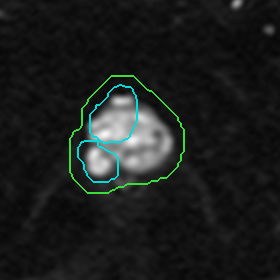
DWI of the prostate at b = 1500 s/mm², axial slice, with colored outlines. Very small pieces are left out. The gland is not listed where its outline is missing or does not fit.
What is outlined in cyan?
A lesion in the right side of the gland.
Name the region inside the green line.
The prostate gland.
Relative to the tissue around it, the lesion is hyperintense.